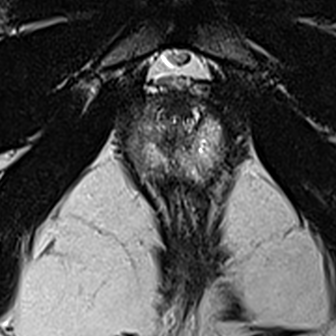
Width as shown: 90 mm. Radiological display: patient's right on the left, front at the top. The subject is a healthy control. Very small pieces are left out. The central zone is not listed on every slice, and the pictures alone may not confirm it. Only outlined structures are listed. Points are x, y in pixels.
Axial T2W image from a prostate MRI. Position of the peripheral zone (PZ): (156, 160). Position of the transition zone (TZ): (179, 128). Position of the anterior fibromuscular stroma: (172, 103). About 25% of the gland's area here is transition zone. The peripheral zone is hyperintense to the transition zone.